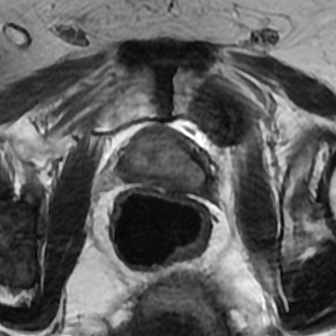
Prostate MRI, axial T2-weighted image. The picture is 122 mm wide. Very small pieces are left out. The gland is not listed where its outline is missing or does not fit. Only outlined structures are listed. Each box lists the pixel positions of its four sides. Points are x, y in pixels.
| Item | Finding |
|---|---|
| Level | mid-gland |
| Prostate | box left=111, top=126, right=226, bottom=208 |
| Periprostatic adipose tissue | (99, 160); (227, 157); on both sides of the gland |
| Lesion | left posterior gland; box left=167, top=157, right=209, bottom=196; 16 x 14 mm |
| Gland size | 42 x 30 mm (transverse x anteroposterior) |